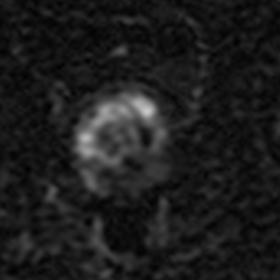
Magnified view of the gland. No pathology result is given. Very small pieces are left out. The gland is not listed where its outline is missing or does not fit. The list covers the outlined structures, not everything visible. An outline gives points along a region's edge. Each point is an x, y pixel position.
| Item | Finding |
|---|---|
| Study | Prostate MRI, high b-value DWI (b = 1500) |
| Prostate | outline 118,73 155,73 171,86 182,116 182,160 171,193 130,213 103,213 82,203 65,183 64,129 75,99 97,80 |
| Lesion | right side of the gland, crossing the midline; outline 124,86 154,89 162,97 162,117 154,125 118,131 104,140 116,173 93,187 78,170 77,145 91,109; about 30% of the gland's cross-section; markedly hyperintense to the adjacent tissue |